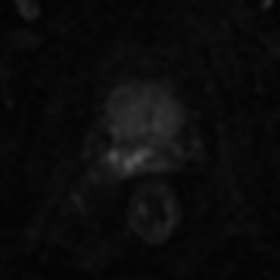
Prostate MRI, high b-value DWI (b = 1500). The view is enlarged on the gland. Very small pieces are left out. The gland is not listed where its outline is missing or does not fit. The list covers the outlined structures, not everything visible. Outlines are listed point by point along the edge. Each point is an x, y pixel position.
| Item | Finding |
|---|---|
| Prostate | outline (117, 71) (161, 71) (185, 88) (198, 105) (212, 143) (208, 171) (190, 181) (164, 181) (134, 194) (103, 194) (92, 187) (85, 171) (85, 137) (99, 92) |
| Lesion | right posterior gland; outline (113, 138) (144, 141) (155, 146) (151, 164) (134, 181) (109, 177) (96, 164) (96, 155); hyperintense to the adjacent tissue |